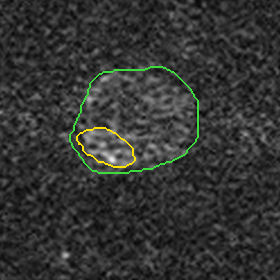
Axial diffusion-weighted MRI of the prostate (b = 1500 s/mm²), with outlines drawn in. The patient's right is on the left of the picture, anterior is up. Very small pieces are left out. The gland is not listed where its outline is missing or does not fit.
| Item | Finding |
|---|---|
| Green | prostate gland |
| Yellow | a lesion in the right posterior gland |
The lesion is markedly hyperintense to the adjacent prostate tissue.